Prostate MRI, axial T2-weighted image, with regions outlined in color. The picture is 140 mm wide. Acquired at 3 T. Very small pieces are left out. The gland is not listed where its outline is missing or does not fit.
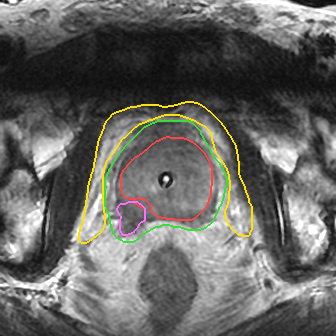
- The red line outlines the central gland.
- Yellow: the periprostatic fat.
- The green line outlines the prostate gland.
- The magenta line outlines a lesion in the right posterior peripheral zone.
This slice is at the mid-gland. Relative to the tissue around it, the lesion is mildly hypointense.